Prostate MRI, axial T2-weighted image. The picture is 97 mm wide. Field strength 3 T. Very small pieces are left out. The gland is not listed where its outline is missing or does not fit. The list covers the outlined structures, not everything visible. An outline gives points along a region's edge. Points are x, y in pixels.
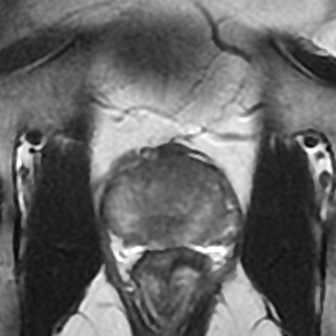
Findings: The slice passes through the prostate at the mid-gland. Position of the prostate: outline (145, 144) (182, 144) (220, 162) (245, 214) (234, 247) (116, 253) (98, 217) (98, 193) (116, 159). Position of the central gland: outline (152, 182) (197, 186) (200, 189) (198, 200) (188, 215) (172, 216) (168, 212) (162, 213) (167, 210) (163, 208) (150, 208) (143, 200) (145, 187). Position of the periprostatic fat: outline (224, 71) (250, 74) (263, 90) (247, 207) (236, 178) (219, 153) (190, 141) (133, 144) (91, 179) (92, 116) (98, 92) (110, 77) (125, 74) (172, 92) (186, 92) (199, 90). It is outlined anterior to and on both sides of the prostate. Anterior midline fat thickness: 13 mm. Lesion 1 lies in the anterior gland on both sides of the midline: outline (153, 151) (179, 151) (195, 160) (195, 171) (188, 179) (147, 179) (140, 161). It measures 16 x 8 mm. Relative to the tissue around it, it is mildly hypointense. Lesion 2 (right posterior peripheral zone): outline (160, 211) (167, 212) (169, 220) (169, 229) (165, 234) (147, 245) (133, 249) (122, 248) (124, 234) (139, 218). It measures 16 x 8 mm. Relative to the tissue around it, it is mildly hypointense.